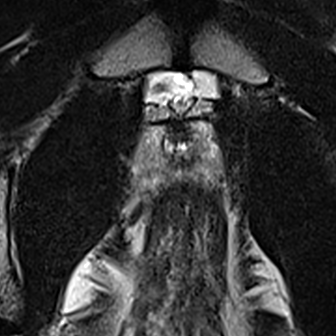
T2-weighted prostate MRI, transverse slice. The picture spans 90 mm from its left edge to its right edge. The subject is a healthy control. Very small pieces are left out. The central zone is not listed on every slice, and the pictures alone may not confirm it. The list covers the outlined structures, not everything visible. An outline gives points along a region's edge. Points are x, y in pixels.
Peripheral zone: outline (195, 122) (205, 122) (217, 134) (221, 148) (221, 177) (217, 183) (209, 189) (193, 189) (182, 184) (150, 187) (133, 168) (133, 160) (144, 145) (146, 130) (162, 124) (165, 136) (161, 145) (168, 159) (176, 167) (187, 167) (198, 155). Anterior fibromuscular stroma (AFMS): outline (172, 119) (187, 122) (185, 132) (168, 131).